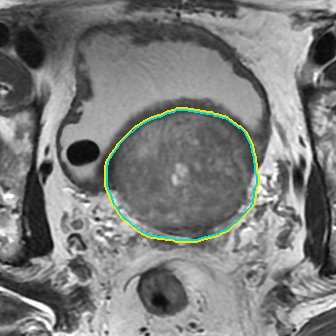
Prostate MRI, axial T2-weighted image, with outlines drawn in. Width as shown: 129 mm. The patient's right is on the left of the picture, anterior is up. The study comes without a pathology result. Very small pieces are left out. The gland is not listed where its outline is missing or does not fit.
Outlines: Outlined in cyan: the central gland. The yellow line outlines the prostate.
Level: base.